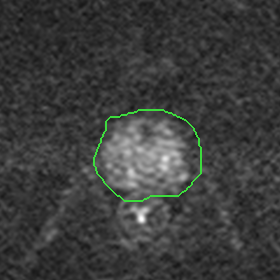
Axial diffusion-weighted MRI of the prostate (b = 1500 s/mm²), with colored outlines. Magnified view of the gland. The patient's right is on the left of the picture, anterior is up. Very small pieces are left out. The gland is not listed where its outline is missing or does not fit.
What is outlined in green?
The prostate gland.